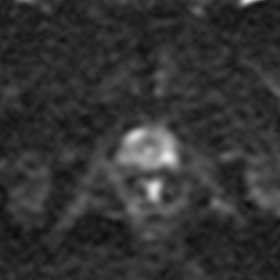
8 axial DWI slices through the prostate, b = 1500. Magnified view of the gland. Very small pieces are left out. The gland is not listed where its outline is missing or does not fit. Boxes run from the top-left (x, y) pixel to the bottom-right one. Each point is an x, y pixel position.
Picture 1. The prostate gland is at box (101, 114) to (187, 182).
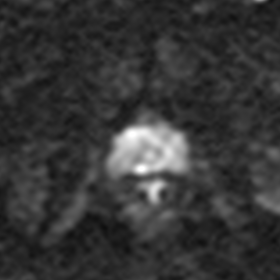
Picture 2. Position of the prostate gland: box (94, 107) to (194, 190).
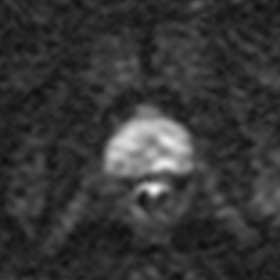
Picture 3. The prostate gland is at box (97, 96) to (205, 186).
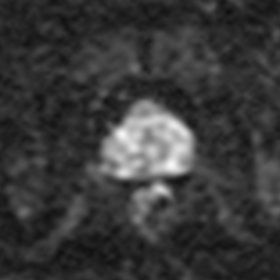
Picture 4. Prostate gland: box (90, 89) to (201, 190).
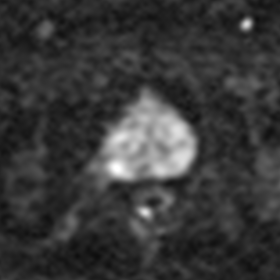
Picture 5. The prostate gland is at box (86, 78) to (208, 186). The lesion (right posterior gland): (117, 168).
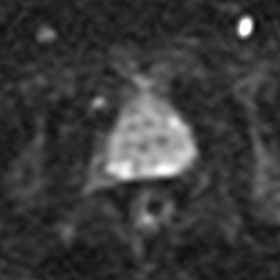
Picture 6. The prostate gland is at box (97, 68) to (201, 182).
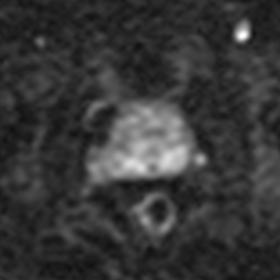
Picture 7. The prostate gland is at box (76, 93) to (208, 193).
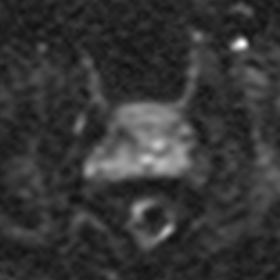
Picture 8. The prostate gland is at box (72, 89) to (212, 186).
Summary: The lesion is in the right posterior gland, on picture 5.